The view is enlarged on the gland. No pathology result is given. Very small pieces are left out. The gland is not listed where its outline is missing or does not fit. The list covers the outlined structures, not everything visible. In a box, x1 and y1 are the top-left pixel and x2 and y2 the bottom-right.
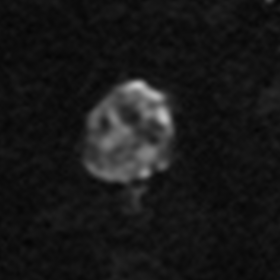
DWI of the prostate at b = 2000 s/mm², axial slice. Position of the prostate gland: box x1=80 y1=75 x2=182 y2=189. The lesion is in the left anterior gland, at box x1=122 y1=78 x2=173 y2=132. Relative to the tissue around it, it is markedly hyperintense.